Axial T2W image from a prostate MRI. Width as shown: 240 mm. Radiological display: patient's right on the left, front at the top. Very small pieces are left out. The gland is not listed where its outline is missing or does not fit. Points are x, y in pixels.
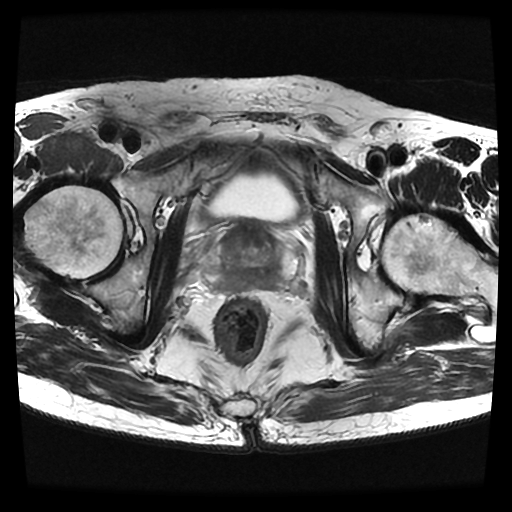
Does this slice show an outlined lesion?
Yes, one.
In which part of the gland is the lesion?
In the prostate region, across the midline.
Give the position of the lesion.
(267, 276).
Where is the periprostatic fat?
(188, 285); (302, 234).
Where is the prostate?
(245, 257).
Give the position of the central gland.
(252, 250).
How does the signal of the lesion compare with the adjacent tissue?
Mildly hypointense.